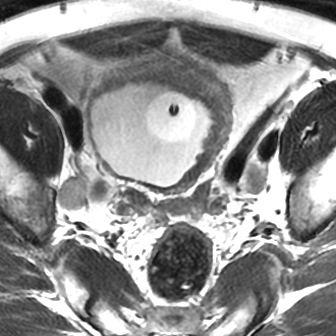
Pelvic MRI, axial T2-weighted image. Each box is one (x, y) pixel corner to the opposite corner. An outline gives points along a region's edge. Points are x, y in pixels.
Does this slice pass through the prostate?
No. The slice lies above the base of the gland.